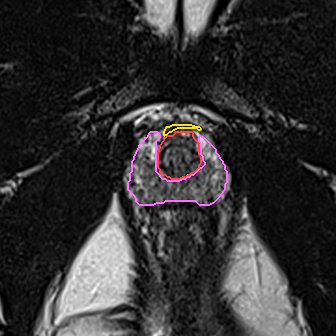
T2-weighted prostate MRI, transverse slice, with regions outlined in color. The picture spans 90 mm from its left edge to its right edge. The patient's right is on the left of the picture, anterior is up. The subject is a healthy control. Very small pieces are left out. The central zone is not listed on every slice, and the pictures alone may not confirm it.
Outlined in yellow: the anterior fibromuscular stroma. The magenta line outlines the peripheral zone. Red: the transition zone (TZ).
On this slice the prostate is 27 mm wide and 22 mm front to back. The peripheral zone has higher T2 signal than the transition zone.